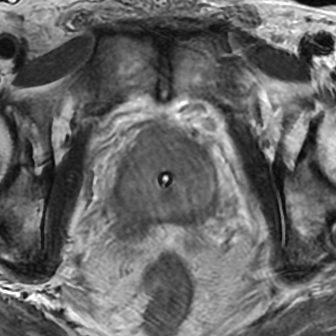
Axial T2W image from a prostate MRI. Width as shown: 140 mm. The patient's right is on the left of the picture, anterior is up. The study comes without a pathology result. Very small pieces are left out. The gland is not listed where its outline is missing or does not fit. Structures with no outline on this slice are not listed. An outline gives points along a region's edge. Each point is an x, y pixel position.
This slice is at the mid-gland. Position of the prostate: outline 148,127 170,127 205,144 218,169 219,199 204,224 161,221 150,237 125,241 109,228 111,205 123,182 124,147. The central gland is at outline 154,130 180,133 206,150 216,176 213,209 155,218 125,201 129,144. The periprostatic fat is at outline 144,88 157,103 172,104 195,97 220,112 230,126 236,152 264,216 264,239 246,242 220,217 221,176 210,150 184,132 169,127 149,127 128,141 119,196 110,210 93,219 80,237 71,233 86,181 87,133 128,95. It is outlined anterior to and on both sides of the prostate. In the midline the fat in front of the gland is 9 mm thick. Fat-to-gland area ratio on this slice: about 1.1. The lesion is in the right posterior peripheral zone, at outline 120,199 125,199 133,207 150,214 155,220 154,230 140,238 125,237 117,233 114,230 114,220 118,214 115,205. It measures 19 x 14 mm. Relative to the tissue around it, it is mildly hypointense.